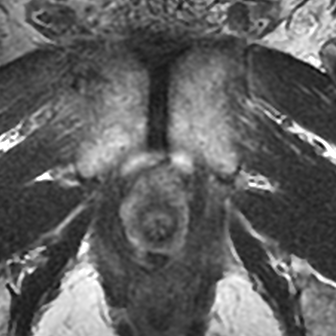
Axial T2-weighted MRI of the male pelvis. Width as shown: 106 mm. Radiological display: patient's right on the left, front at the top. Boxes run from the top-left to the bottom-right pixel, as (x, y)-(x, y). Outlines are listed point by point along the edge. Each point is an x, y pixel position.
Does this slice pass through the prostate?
Yes.
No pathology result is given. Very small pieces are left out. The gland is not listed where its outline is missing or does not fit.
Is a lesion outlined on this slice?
No.
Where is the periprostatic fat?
(131, 162).
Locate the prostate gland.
(156, 216).
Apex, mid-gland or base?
Apex.